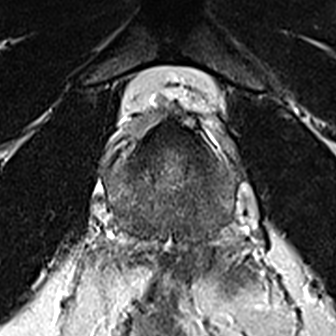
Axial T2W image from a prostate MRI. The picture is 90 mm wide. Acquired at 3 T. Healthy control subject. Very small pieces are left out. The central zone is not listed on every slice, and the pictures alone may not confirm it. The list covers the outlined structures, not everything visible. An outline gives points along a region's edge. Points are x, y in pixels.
{"peripheral zone": "right outline 124,162 133,162 141,170 148,190 163,205 159,218 143,233 122,225 107,202 113,177; left outline 218,158 234,173 236,202 225,226 218,233 208,233 195,221 195,212 210,195 215,183 215,164", "transition zone (TZ)": "outline 153,142 192,142 214,157 215,184 201,206 151,196 145,158", "central zone (CZ)": "outline 165,216 189,216 209,236 200,242 181,242 176,238 156,240 148,236 145,231", "gland size": "34 x 26 mm (transverse x anteroposterior)", "transition zone share": "about 40% of the gland's area"}